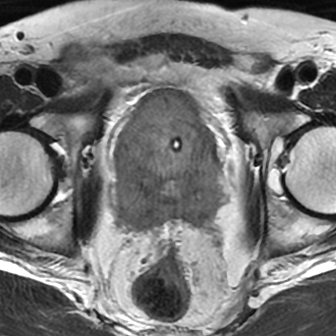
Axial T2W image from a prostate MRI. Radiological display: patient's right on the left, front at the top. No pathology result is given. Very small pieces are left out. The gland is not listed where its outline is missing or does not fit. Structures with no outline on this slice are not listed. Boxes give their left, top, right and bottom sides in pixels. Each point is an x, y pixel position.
Findings: Level: mid-gland. Position of the prostate: box left=113, top=87, right=231, bottom=234. Position of the central gland: (166, 149). Position of the periprostatic fat: (192, 77). It lies anterior to and on both sides of the gland. The lesion (posterior peripheral zone on both sides of the midline): box left=117, top=143, right=224, bottom=227. It takes up about 35% of the gland's cross-section.